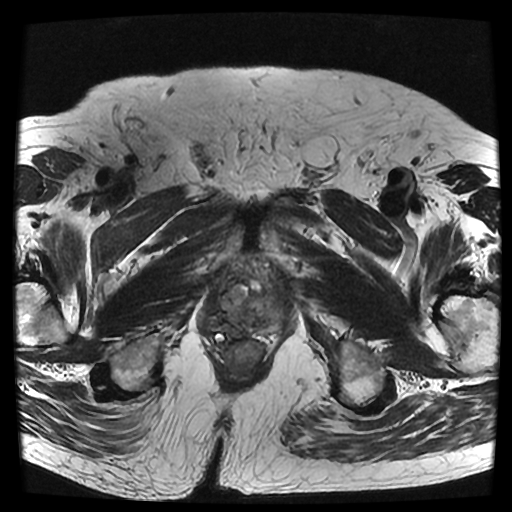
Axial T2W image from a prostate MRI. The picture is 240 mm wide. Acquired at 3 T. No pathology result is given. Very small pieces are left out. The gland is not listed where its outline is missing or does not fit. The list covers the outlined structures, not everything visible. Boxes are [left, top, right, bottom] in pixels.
The prostate gland is at box [211, 253, 293, 338]. The lesion lies in the gland on both sides of the midline: box [213, 256, 292, 336]. Size on this slice: 42 x 33 mm. It occupies about 90% of the gland on this slice.